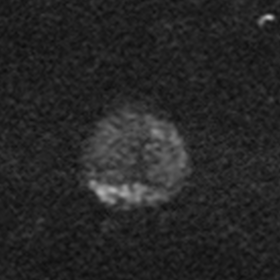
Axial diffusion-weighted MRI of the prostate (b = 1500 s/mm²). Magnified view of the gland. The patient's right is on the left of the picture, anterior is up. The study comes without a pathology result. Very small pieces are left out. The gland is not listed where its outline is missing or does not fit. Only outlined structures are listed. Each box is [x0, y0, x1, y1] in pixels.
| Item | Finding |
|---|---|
| Prostate gland | box [74, 101, 196, 219] |
| Lesion | posterior gland on both sides of the midline; box [87, 178, 178, 208]; hyperintense to the adjacent tissue |